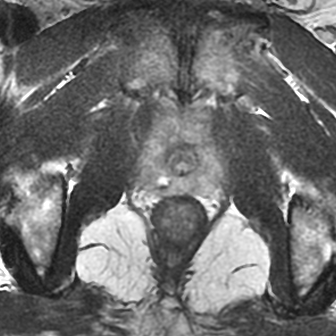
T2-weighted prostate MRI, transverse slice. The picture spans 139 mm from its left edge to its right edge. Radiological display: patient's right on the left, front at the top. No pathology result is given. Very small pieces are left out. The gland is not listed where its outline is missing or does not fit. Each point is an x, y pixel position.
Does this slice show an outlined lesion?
No.
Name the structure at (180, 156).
The prostate.
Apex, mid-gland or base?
Apex.